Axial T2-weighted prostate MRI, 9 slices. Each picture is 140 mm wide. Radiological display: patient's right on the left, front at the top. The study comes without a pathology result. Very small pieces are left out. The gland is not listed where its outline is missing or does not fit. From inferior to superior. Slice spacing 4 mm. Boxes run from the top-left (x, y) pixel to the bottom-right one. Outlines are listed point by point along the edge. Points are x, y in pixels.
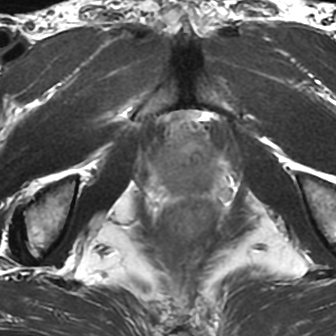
Picture 1, apex. Lesion 1 (right side of the gland): outline 158,130 163,131 181,153 195,176 205,186 203,192 195,193 183,189 173,191 164,185 151,168 147,161 147,148.
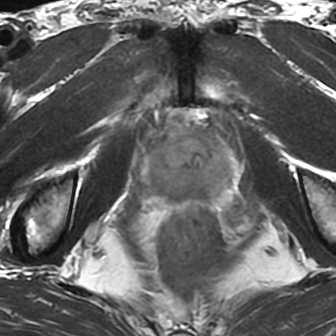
Picture 2, mid-gland. Lesion 1 is in the right posterior gland, at outline 154,134 167,145 175,166 190,167 204,197 181,201 143,183 142,154.
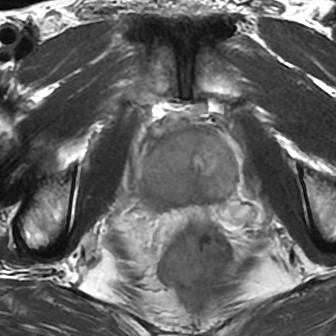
Picture 3. Periprostatic fat: outline 202,97 212,99 239,125 250,150 253,166 252,180 265,203 265,214 261,215 243,197 242,160 230,137 203,113 173,112 154,122 142,134 132,163 134,205 119,222 111,225 96,225 110,178 123,153 126,140 143,108 152,101 162,99. Lesion 1 is in the right side of the gland, crossing the midline, at box (143, 131) to (207, 209).
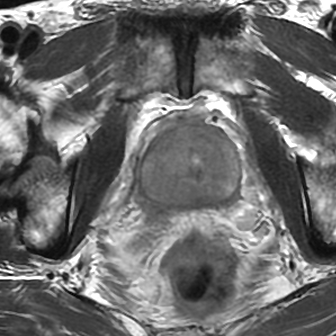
Picture 4, mid-gland. Position of the periprostatic fat: outline 208,90 217,90 235,106 253,150 266,167 268,182 280,222 271,220 268,200 253,187 249,158 232,133 208,113 198,108 189,107 150,119 146,123 141,133 141,140 126,166 123,205 104,229 91,231 89,224 99,213 126,147 135,99 151,97 156,94 187,98. Lesion 1 (right posterior central gland, crossing the midline): outline 150,150 164,164 209,189 213,200 202,205 175,206 147,195 140,187 140,175 144,157.
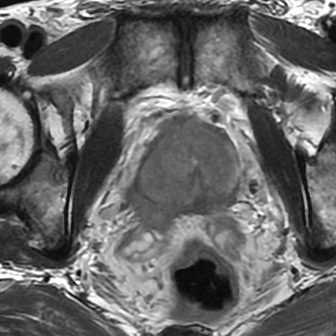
Picture 5, mid-gland. Position of the periprostatic fat: outline 160,79 176,80 183,88 214,81 243,97 263,162 289,219 271,222 243,204 249,179 248,161 234,131 221,120 183,112 151,132 118,205 127,227 98,259 91,259 84,252 83,230 94,205 121,164 127,103 138,89. Lesion 1 lies in the right posterior peripheral zone: box (126, 187) to (178, 234).
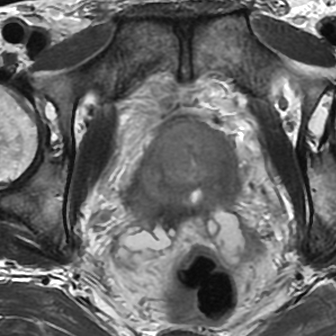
Picture 6, mid-gland. Periprostatic fat: outline 160,72 178,81 216,72 238,86 279,170 289,223 273,232 253,226 250,214 235,204 243,155 234,132 212,114 182,114 160,123 145,139 122,192 130,216 86,248 83,216 114,158 119,108 145,78. Lesion 1 is in the right posterior peripheral zone, at box (135, 165) to (179, 219).
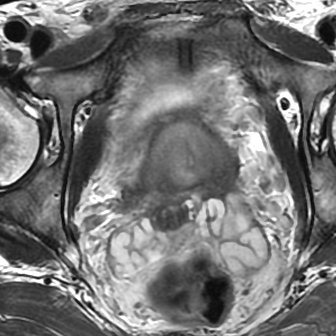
Picture 7, base. Lesion 1 lies in the right posterior gland: outline 143,161 148,162 154,172 166,183 177,187 176,195 171,199 173,200 182,200 188,203 188,213 180,222 160,223 156,220 158,206 167,201 168,198 151,205 143,203 141,196. Lesion 2 lies in the left side of the gland: box (205, 147) to (237, 197).
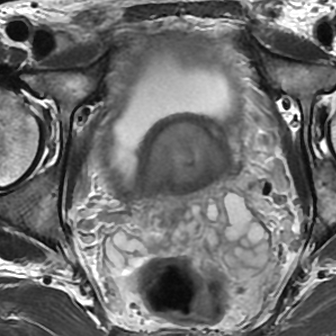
Picture 8, base. Prostate gland: box (146, 115) to (230, 195).
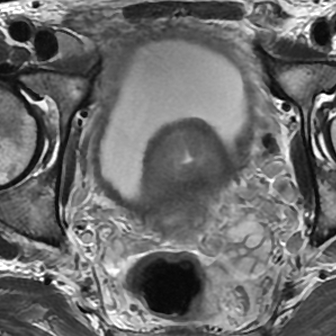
Picture 9, base. Prostate gland: box (141, 120) to (227, 198).
- Largest cross-section: about 52 x 52 mm (transverse x anteroposterior).
- Lesion 1 is in the right posterior gland, apex to base, on pictures 1 to 7, largest on picture 3 (34 x 24 mm), about 10 mL.
- Lesion 2: left side of the gland, base, outlined on picture 7 (24 x 12 mm), about 0.7 mL; mildly hypointense to the adjacent tissue.